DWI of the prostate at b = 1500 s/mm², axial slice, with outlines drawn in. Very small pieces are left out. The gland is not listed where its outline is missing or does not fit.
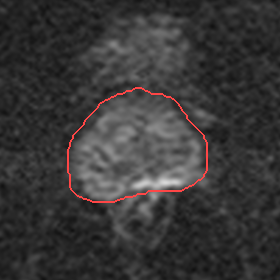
The red line outlines the prostate.